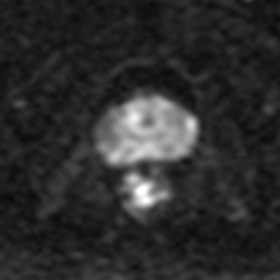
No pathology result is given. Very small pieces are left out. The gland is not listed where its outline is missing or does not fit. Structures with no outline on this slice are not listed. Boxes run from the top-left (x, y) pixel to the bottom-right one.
- Axial diffusion-weighted MRI of the prostate (b = 1500 s/mm²).
- Position of the prostate: box (83, 81) to (212, 177).
- The lesion (left side of the gland): box (175, 105) to (202, 139).